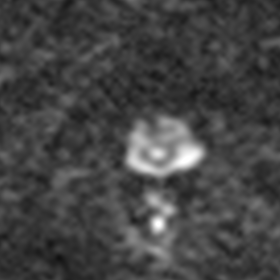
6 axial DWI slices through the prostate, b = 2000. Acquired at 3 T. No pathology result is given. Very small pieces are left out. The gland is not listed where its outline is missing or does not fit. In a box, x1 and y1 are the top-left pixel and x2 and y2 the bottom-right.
Picture 1. Position of the prostate gland: box x1=123 y1=107 x2=213 y2=185. Lesion 1 is in the left side of the gland, at box x1=172 y1=136 x2=201 y2=169.
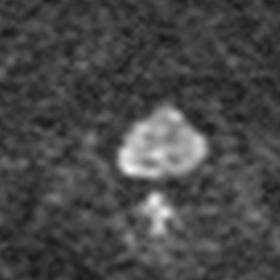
Picture 2. The prostate gland is at box x1=110 y1=99 x2=205 y2=189.
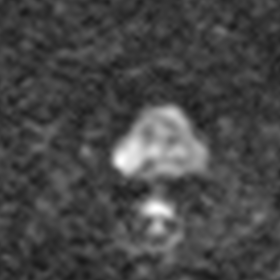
Picture 3. Prostate gland: box x1=106 y1=103 x2=209 y2=181. Lesion 2 (right side of the gland): box x1=119 y1=132 x2=147 y2=169.
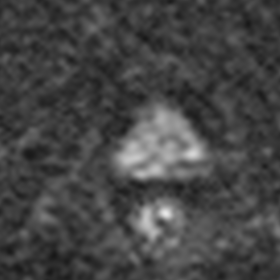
Picture 4. Position of the prostate gland: box x1=102 y1=82 x2=226 y2=197.
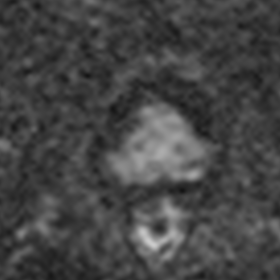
Picture 5. Prostate gland: box x1=94 y1=90 x2=226 y2=202.
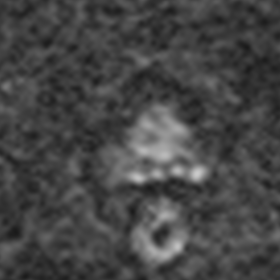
Picture 6. Prostate gland: box x1=86 y1=95 x2=217 y2=206.
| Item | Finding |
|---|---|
| Lesion 1 | left side of the gland; picture 1; hyperintense to the adjacent tissue |
| Lesion 2 | right side of the gland; picture 3; hyperintense to the adjacent tissue |